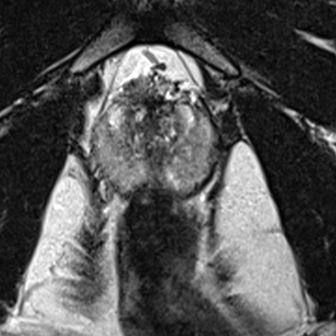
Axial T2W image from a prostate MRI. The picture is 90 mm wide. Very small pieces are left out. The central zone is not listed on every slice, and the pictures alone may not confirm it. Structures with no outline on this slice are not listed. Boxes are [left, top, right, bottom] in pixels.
Peripheral zone (PZ): right part box [95, 105, 149, 194]; left part box [164, 103, 216, 194]. The transition zone (TZ) is at box [126, 110, 179, 162]. Position of the anterior fibromuscular stroma (AFMS): box [141, 99, 170, 110]. On this slice the prostate is 32 mm wide and 25 mm front to back. The peripheral zone has higher T2 signal than the transition zone.